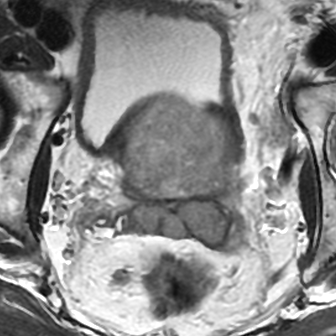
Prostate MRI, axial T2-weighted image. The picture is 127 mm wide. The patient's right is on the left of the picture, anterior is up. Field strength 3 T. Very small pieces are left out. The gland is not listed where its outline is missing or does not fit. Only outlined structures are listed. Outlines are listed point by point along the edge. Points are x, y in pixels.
{"level": "base", "prostate": "outline 166,98 214,117 232,139 235,176 216,204 240,227 235,253 205,254 131,238 121,230 122,212 137,201 122,174 127,132 145,105", "central gland": "outline 166,97 214,116 229,131 236,176 223,196 162,205 127,191 121,174 126,132 144,104", "lesion": "prostate region, across the midline; outline 195,201 220,206 239,225 235,253 205,254 131,238 121,230 122,212 137,202 177,207; 46 x 20 mm; about 35% of the gland's cross-section", "gland size": "45 x 59 mm (transverse x anteroposterior)"}